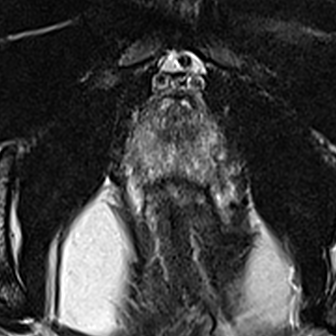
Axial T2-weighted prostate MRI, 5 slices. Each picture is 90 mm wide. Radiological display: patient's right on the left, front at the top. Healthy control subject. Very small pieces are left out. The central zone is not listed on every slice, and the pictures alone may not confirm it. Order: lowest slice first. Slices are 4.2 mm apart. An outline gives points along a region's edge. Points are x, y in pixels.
Picture 1. Peripheral zone (PZ): outline 195,99 219,127 219,152 212,177 191,181 184,175 161,175 154,182 137,180 128,168 135,110 140,107 146,125 162,141 188,141 204,132.
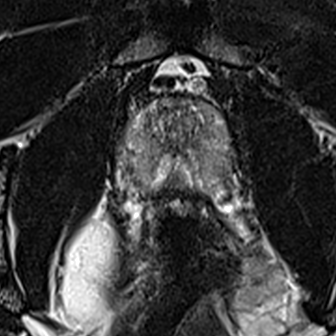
Picture 2. Peripheral zone (PZ): outline 153,101 152,136 163,149 175,156 202,138 202,115 196,110 199,102 207,102 224,115 230,156 218,179 211,184 199,184 189,178 180,164 167,176 159,190 139,186 131,178 124,164 126,136 137,114.
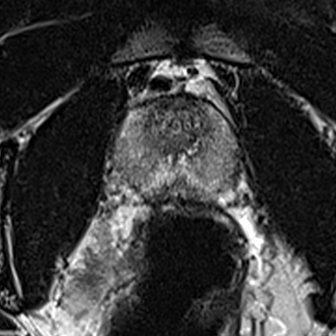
Picture 3. Peripheral zone (PZ): outline 203,102 219,112 240,142 238,166 223,189 219,193 210,192 186,169 171,170 161,180 153,181 142,193 132,188 120,173 114,158 118,133 126,117 135,108 149,103 150,111 146,117 148,138 166,162 178,162 204,151 213,135 212,119 202,107.
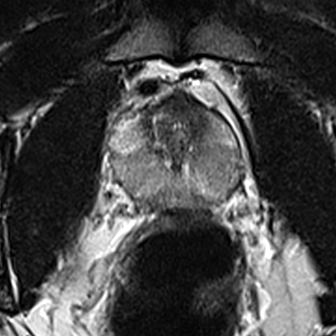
Picture 4. Position of the peripheral zone (PZ): outline 142,112 148,149 170,169 188,169 208,147 214,114 236,139 241,181 224,199 212,199 182,179 139,203 114,177 113,156 118,127.
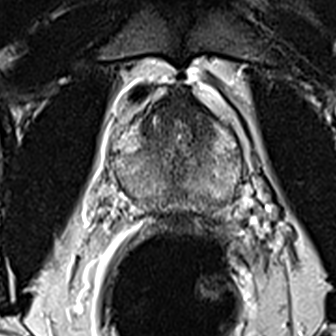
Picture 5. The peripheral zone (PZ) lies on both sides: on the right at outline 136,117 142,117 144,139 152,157 165,172 165,184 154,199 131,197 118,182 120,138; on the left at outline 219,125 237,137 244,171 229,194 210,202 191,189 184,173 211,155.
At its widest (picture 4) the gland measures 35 mm transverse by 31 mm anteroposterior. About 30% of the outlined gland is transition zone.